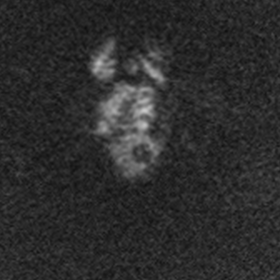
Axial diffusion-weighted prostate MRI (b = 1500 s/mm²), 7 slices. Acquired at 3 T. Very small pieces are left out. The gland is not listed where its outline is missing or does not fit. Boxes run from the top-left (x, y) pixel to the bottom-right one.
Picture 1. The prostate is at box (85, 67) to (168, 182). The lesion (gland on both sides of the midline): box (92, 79) to (155, 140).
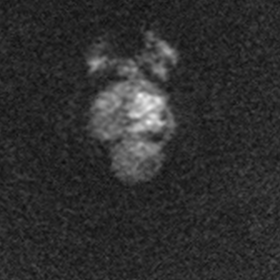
Picture 2. Prostate: box (80, 75) to (182, 144). The lesion (left side of the gland): box (127, 89) to (172, 137).
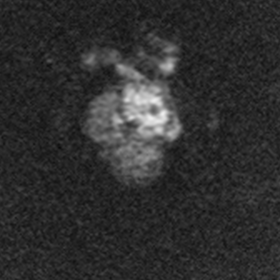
Picture 3. Position of the prostate: box (75, 70) to (188, 149). The lesion (left side of the gland, crossing the midline): box (117, 79) to (180, 142).
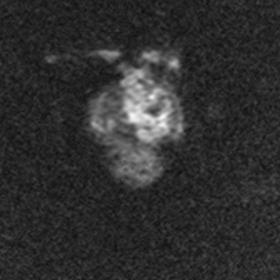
Picture 4. Position of the prostate: box (77, 59) to (195, 147). The lesion lies in the left side of the gland, crossing the midline: box (120, 70) to (180, 140).
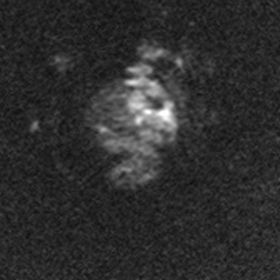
Picture 5. The prostate is at box (87, 60) to (177, 195). The lesion lies in the left anterior gland: box (120, 65) to (173, 137).
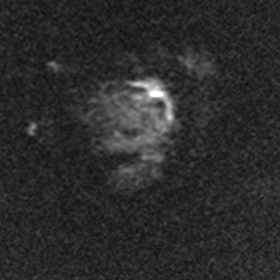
Picture 6. Prostate: box (78, 70) to (177, 199). The lesion lies in the left anterior gland: box (125, 79) to (172, 124).
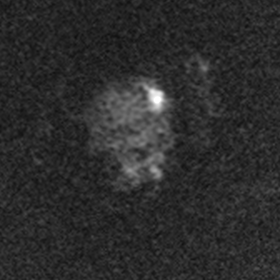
Picture 7. Prostate: box (87, 70) to (175, 197). The lesion (left anterior gland): box (138, 82) to (168, 117).
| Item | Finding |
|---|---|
| Lesion | left side of the gland, crossing the midline; pictures 1 to 7; markedly hyperintense to the adjacent tissue on picture 4 |